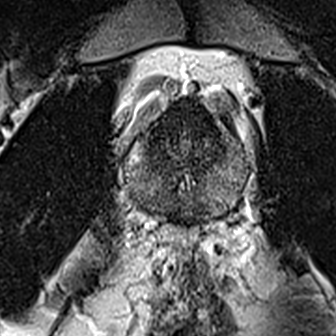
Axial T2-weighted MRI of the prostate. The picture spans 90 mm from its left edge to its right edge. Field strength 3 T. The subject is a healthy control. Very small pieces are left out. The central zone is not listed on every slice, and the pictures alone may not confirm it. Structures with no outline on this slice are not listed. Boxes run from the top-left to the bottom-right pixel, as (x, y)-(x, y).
- Peripheral zone (PZ): right part box (127, 137)-(174, 212); left part box (202, 126)-(248, 216).
- Transition zone (TZ): box (151, 126)-(222, 177).
- Anterior fibromuscular stroma (AFMS): box (163, 108)-(207, 124).
- On this slice the prostate is 32 mm wide and 30 mm front to back.
- About 35% of the gland's area here is transition zone.
- The peripheral zone is hyperintense to the transition zone.